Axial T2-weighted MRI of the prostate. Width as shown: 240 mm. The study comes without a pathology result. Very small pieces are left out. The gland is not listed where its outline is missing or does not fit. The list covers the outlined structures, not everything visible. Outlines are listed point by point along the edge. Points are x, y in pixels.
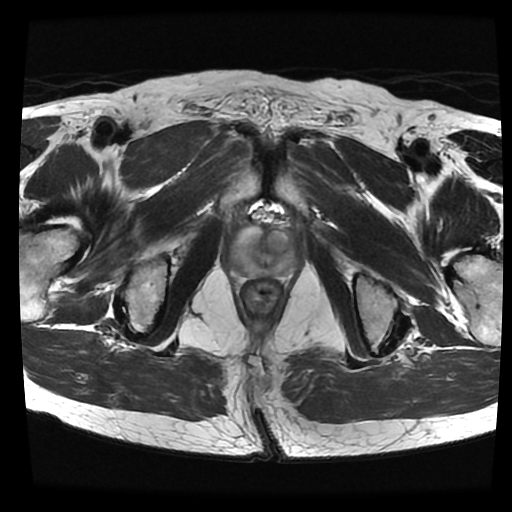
{"level": "apex", "prostate gland": "outline (264, 222) (286, 224) (297, 233) (299, 270) (290, 279) (239, 280) (227, 267) (227, 245) (240, 228)", "central gland": "outline (268, 229) (286, 234) (289, 251) (278, 266) (263, 270) (251, 256) (251, 249) (259, 236)", "periprostatic fat": "outline (258, 198) (283, 203) (288, 208) (287, 219) (283, 223) (255, 223) (245, 220) (245, 209); anterior to the gland; 11 mm thick in the anterior midline", "lesion": "none outlined", "central gland share": "about 30% of the gland's area"}